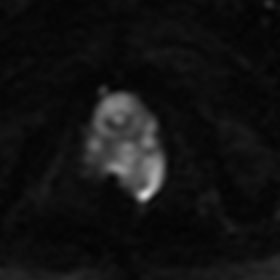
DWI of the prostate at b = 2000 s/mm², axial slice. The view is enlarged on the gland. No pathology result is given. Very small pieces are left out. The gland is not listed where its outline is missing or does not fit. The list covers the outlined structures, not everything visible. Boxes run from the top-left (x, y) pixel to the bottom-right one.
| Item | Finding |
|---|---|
| Prostate gland | box (77, 84) to (179, 214) |
| Lesion | left posterior gland, crossing the midline; box (98, 136) to (172, 207); about 40% of the gland's cross-section; hyperintense to the adjacent tissue |